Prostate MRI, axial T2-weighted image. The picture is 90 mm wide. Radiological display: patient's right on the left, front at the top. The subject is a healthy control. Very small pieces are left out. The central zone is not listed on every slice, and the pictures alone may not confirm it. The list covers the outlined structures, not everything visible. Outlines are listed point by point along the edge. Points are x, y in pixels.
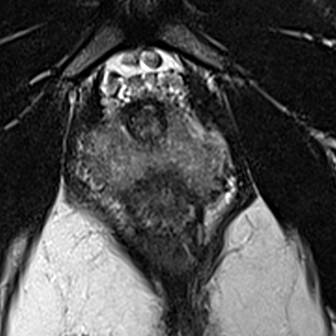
- Position of the peripheral zone (PZ): outline (178, 110) (222, 150) (218, 169) (210, 179) (194, 183) (171, 168) (156, 168) (133, 185) (114, 185) (93, 174) (85, 154) (85, 136) (102, 120) (111, 120) (128, 138) (155, 144) (164, 138).